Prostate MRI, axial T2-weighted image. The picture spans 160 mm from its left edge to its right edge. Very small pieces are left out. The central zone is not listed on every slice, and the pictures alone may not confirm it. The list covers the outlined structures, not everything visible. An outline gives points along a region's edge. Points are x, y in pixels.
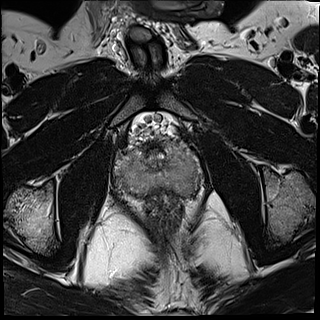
Position of the peripheral zone (PZ): outline 167,142 182,147 195,163 198,181 191,195 185,196 158,185 153,185 142,193 127,191 119,173 121,163 135,149 141,149 140,160 144,168 150,173 163,173 169,165 169,156 165,151. Position of the transition zone: outline 149,149 164,150 169,154 164,172 147,171 143,167 141,154. The anterior fibromuscular stroma is at outline 148,141 162,141 164,143 164,149 160,150 157,148 150,148 145,151 142,150 140,146. On this slice the prostate is 39 mm wide and 27 mm front to back. About 15% of the gland's area here is transition zone.